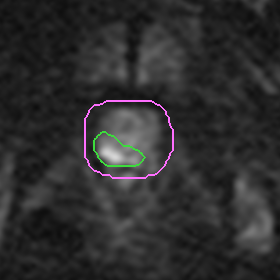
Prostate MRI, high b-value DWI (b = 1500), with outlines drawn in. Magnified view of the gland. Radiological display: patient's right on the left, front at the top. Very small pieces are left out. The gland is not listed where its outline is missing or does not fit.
Outlines: Magenta: the prostate. Green: a lesion in the right posterior gland.
The lesion is hyperintense to the adjacent prostate tissue.